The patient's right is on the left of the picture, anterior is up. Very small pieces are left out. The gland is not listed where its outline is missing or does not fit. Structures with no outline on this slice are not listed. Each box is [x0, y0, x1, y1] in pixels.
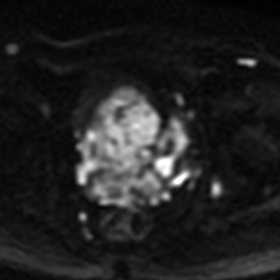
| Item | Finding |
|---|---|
| Study | Axial diffusion-weighted MRI of the prostate (b = 1500 s/mm²) |
| Prostate gland | box [72, 78, 208, 218] |
| Lesion | midline anterior gland; box [120, 99, 158, 149]; hyperintense to the adjacent tissue |